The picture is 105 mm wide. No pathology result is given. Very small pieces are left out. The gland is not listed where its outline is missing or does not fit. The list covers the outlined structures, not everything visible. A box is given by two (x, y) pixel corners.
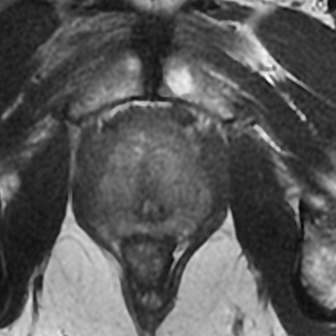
T2-weighted prostate MRI, transverse slice. This slice is at the apex. Position of the prostate: box (81, 108)-(223, 243). This slice has no outlined lesion. The gland measures 44 mm transverse by 42 mm anteroposterior on this slice.